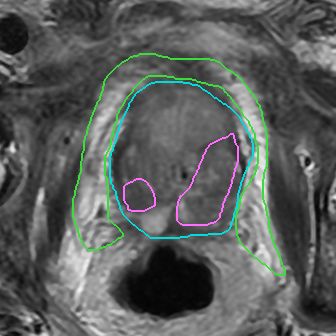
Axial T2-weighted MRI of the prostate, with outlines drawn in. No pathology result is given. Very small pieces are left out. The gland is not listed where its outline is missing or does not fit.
- Green: the periprostatic fat.
- The cyan line outlines the prostate gland.
- The magenta line outlines a lesion in the left side of the gland and a lesion in the right posterior gland.